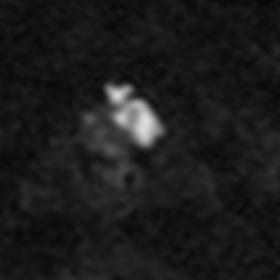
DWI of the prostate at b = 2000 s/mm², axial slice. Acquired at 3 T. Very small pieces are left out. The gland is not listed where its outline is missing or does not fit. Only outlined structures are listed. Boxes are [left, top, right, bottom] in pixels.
- Position of the prostate: box [75, 62, 179, 191].
- The lesion is in the gland on both sides of the midline, at box [101, 81, 168, 154]. It occupies about 40% of the gland on this slice. Relative to the tissue around it, it is markedly hyperintense.